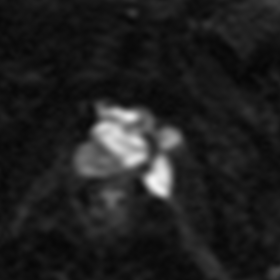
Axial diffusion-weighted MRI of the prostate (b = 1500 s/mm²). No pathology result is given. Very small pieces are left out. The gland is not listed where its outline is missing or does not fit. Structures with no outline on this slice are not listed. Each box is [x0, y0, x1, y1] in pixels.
- Prostate: box [66, 97, 185, 203].
- The lesion (gland on both sides of the midline): box [93, 108, 175, 189]. It takes up about 55% of the gland's cross-section.